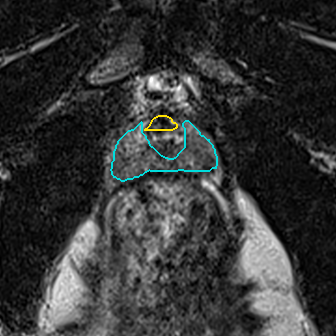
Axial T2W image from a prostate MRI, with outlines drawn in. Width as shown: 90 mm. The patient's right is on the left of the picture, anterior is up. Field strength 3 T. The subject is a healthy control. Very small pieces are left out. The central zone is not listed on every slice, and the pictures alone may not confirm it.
{"yellow": "anterior fibromuscular stroma (AFMS)", "cyan": "peripheral zone"}